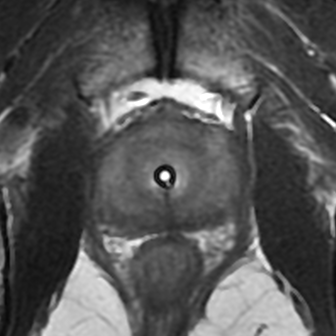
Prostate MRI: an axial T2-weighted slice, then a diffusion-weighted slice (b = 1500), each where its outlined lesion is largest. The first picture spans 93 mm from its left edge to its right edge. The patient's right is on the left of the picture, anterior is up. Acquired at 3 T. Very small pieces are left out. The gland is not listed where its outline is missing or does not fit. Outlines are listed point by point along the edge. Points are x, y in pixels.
T2: lesion at outline 109,137 118,137 120,173 125,186 144,204 142,220 118,229 103,225 93,206 93,161 98,148.
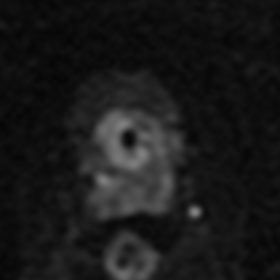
DWI: lesion at outline 111,103 146,103 174,120 178,145 166,163 139,178 111,178 84,155 80,138 88,118.
The lesion outlined on T2 is in the right peripheral zone and measures 26 x 14 mm. The lesion outlined on DWI is in the prostate region, across the midline.